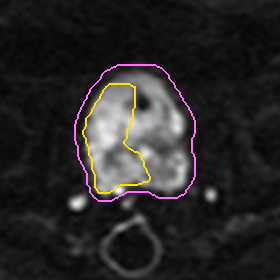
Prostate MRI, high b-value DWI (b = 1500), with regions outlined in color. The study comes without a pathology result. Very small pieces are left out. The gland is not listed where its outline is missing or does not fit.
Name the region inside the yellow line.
A lesion in the right side of the gland.
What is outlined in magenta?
The prostate gland.
Relative to the tissue around it, the lesion is hyperintense.